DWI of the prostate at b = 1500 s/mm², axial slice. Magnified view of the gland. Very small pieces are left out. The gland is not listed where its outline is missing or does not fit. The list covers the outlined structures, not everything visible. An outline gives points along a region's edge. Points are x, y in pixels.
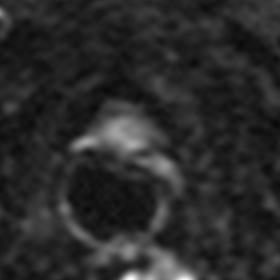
Findings: The prostate gland is at outline 129,91 200,136 210,171 191,202 132,202 114,167 90,152 96,111. The lesion is in the prostate region, mostly left of the midline, at outline 146,140 173,140 187,153 187,175 174,188 153,188 136,175 136,146.